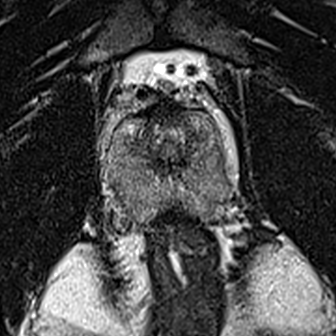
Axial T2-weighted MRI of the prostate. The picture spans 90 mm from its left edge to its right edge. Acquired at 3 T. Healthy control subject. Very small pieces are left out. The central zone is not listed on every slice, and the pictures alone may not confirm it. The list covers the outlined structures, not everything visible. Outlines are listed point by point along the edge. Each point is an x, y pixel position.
- The peripheral zone lies on both sides: on the right at outline (124, 120) (141, 121) (130, 143) (131, 155) (151, 178) (171, 183) (166, 203) (149, 219) (135, 217) (106, 176) (106, 154); on the left at outline (188, 109) (205, 111) (217, 121) (223, 144) (228, 199) (222, 210) (213, 210) (209, 216) (190, 205) (176, 187) (180, 173) (191, 164) (204, 138) (198, 126) (185, 114).
- Position of the transition zone (TZ): outline (152, 120) (187, 120) (201, 132) (192, 164) (168, 181) (130, 156) (136, 131).
- Anterior fibromuscular stroma: outline (148, 108) (178, 108) (181, 117) (149, 121) (137, 115).
- On this slice the prostate is 32 mm wide and 30 mm front to back.
- About 30% of the gland's area here is transition zone.
- The peripheral zone has higher T2 signal than the transition zone.